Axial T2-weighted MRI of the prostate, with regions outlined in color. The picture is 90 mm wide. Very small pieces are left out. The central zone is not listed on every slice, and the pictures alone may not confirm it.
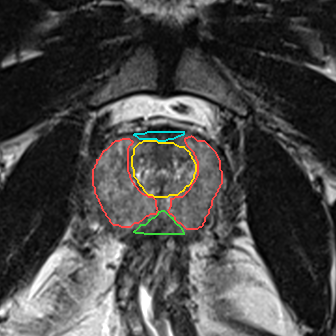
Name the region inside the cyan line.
The anterior fibromuscular stroma (AFMS).
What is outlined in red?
The peripheral zone (PZ).
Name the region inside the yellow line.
The transition zone (TZ).
The gland measures 35 mm transverse by 28 mm anteroposterior on this slice. About 30% of the gland's area here is transition zone.